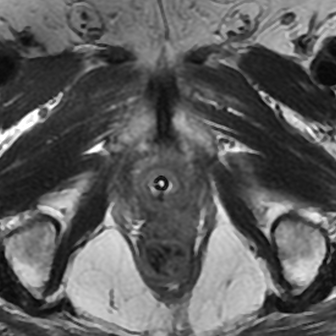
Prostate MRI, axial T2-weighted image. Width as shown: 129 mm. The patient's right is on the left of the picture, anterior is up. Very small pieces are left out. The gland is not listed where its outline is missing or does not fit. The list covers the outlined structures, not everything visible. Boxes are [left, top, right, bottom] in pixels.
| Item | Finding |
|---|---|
| Level | apex |
| Prostate | box [118, 144, 210, 249] |
| Lesion | left posterior gland, crossing the midline; box [143, 204, 200, 244]; 24 x 15 mm |
| Gland size | 35 x 40 mm (transverse x anteroposterior) |